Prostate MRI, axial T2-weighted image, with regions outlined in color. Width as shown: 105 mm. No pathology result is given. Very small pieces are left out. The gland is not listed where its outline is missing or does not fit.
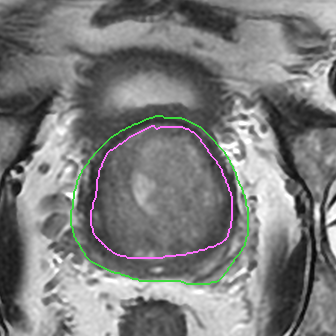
- Magenta: the central gland.
- The green line outlines the prostate gland.
Level: mid-gland.